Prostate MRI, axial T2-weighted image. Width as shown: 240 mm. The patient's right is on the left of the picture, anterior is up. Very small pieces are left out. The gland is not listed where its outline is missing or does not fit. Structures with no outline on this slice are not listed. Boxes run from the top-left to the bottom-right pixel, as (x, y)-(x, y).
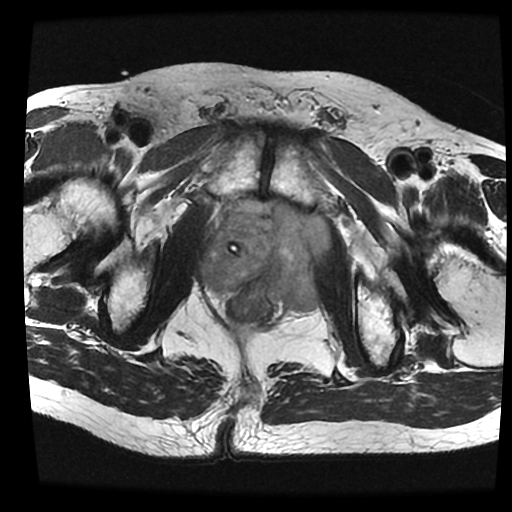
{"level": "mid-gland", "prostate gland": "box (194, 195)-(340, 315)", "lesion": "left side of the gland; box (265, 199)-(334, 310); 54 x 30 mm; about 45% of the gland's cross-section", "gland size": "68 x 56 mm (transverse x anteroposterior)"}